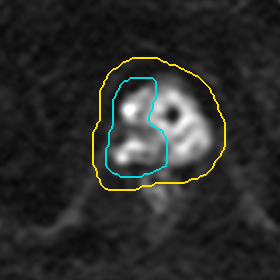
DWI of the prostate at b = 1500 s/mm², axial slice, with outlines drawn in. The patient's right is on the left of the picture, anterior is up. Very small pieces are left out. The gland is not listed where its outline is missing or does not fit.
Yellow: the prostate gland. Outlined in cyan: a lesion in the right side of the gland.